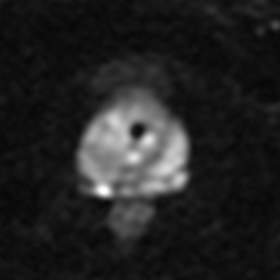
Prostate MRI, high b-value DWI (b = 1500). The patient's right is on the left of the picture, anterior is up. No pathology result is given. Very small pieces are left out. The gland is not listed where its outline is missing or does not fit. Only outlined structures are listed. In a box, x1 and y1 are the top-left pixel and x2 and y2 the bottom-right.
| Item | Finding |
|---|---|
| Prostate | box x1=74 y1=86 x2=192 y2=200 |
| Lesion | left posterior gland; box x1=142 y1=132 x2=181 y2=179; hyperintense to the adjacent tissue |